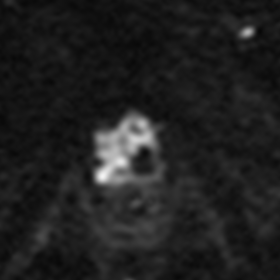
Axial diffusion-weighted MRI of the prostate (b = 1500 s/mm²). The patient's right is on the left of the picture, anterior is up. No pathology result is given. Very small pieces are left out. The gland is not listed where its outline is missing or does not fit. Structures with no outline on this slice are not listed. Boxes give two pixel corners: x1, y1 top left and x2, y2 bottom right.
- Position of the prostate: box x1=84 y1=108 x2=166 y2=190.
- The lesion (gland on both sides of the midline): box x1=91 y1=115 x2=155 y2=183. It occupies about 55% of the gland on this slice. It is markedly hyperintense to the adjacent prostate tissue.